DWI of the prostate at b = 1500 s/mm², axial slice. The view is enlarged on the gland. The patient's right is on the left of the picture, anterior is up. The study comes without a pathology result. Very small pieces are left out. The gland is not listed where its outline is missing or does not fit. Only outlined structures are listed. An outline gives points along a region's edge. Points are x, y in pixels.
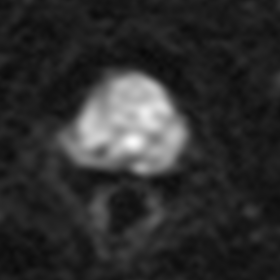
- Position of the prostate gland: outline (124, 62) (162, 63) (193, 94) (193, 148) (183, 171) (102, 172) (63, 149) (58, 117) (76, 90) (94, 72).
- The lesion (gland on both sides of the midline): outline (121, 75) (144, 76) (161, 85) (167, 95) (162, 127) (139, 130) (149, 138) (150, 154) (135, 167) (98, 158) (80, 148) (80, 117) (86, 111) (100, 111) (125, 127) (131, 125) (127, 108) (115, 100) (115, 78). It occupies about 40% of the gland on this slice. It is hyperintense to the adjacent prostate tissue.